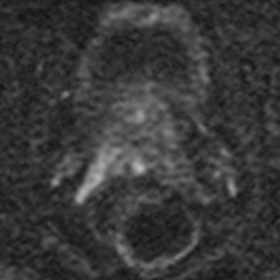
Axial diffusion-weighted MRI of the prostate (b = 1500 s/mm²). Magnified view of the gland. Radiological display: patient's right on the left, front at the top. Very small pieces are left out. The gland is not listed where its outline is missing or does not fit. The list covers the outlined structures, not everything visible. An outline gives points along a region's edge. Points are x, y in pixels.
- Prostate: outline (134, 85) (161, 91) (177, 104) (183, 117) (181, 158) (153, 175) (117, 175) (106, 169) (94, 156) (100, 107).
- This slice has no outlined lesion.